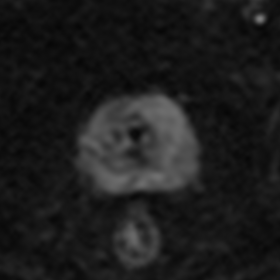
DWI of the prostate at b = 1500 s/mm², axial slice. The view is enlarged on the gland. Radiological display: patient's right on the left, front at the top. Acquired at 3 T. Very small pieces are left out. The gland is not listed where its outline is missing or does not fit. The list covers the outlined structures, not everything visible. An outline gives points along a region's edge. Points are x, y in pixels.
{"prostate gland": "outline 141,88 166,88 187,112 202,147 198,175 189,187 171,194 96,200 86,193 75,171 79,123 97,98", "lesion": "none outlined"}